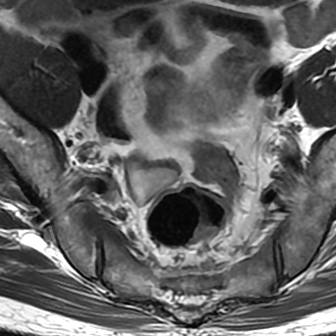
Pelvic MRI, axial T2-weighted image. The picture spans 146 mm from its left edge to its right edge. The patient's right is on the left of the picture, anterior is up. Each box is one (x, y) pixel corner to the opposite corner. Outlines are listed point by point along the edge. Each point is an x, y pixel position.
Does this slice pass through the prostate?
This slice does not pass through the prostate. The slice lies above the base of the gland.